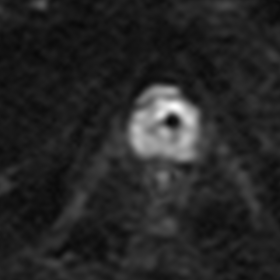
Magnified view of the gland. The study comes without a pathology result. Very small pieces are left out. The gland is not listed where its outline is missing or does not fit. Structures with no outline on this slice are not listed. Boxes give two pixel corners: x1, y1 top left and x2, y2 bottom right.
Prostate MRI, high b-value DWI (b = 1500). Prostate: box x1=115 y1=56 x2=217 y2=175. The lesion is in the anterior gland on both sides of the midline, at box x1=136 y1=77 x2=199 y2=129. It takes up about 25% of the gland's cross-section. It is hyperintense to the adjacent prostate tissue.